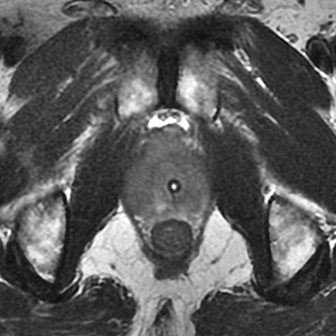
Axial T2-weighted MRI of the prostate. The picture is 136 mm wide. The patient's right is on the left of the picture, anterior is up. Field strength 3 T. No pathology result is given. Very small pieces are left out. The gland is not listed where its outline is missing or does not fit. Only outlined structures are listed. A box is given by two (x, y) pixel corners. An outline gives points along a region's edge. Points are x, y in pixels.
Findings: This slice is at the apex. Position of the prostate: box (120, 126)-(217, 228). Position of the periprostatic fat: outline (151, 113) (158, 114) (161, 118) (185, 116) (192, 124) (192, 129) (179, 129) (175, 126) (170, 126) (161, 130) (147, 130) (147, 115). It is outlined anterior to the prostate. Anterior midline fat thickness: 4 mm. The lesion (gland on both sides of the midline, in 2 parts on this slice): outline (160, 132) (176, 132) (181, 146) (169, 164) (153, 168) (154, 214) (145, 219) (126, 209) (125, 175) (145, 156) (151, 137); box (185, 171)-(213, 223). It occupies about 45% of the gland on this slice.